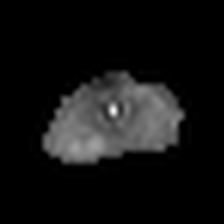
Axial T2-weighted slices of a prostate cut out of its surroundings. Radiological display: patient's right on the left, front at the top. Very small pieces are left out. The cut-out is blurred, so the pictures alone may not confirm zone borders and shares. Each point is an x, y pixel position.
Picture 1. Central gland: (115, 103).
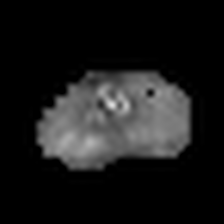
Picture 2. Position of the central gland: (105, 98).
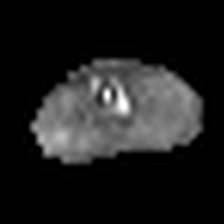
Picture 3. The central gland is at (108, 92).
The prostate has its largest area on picture 3. The central gland accounts for about 40% of the outlined gland volume.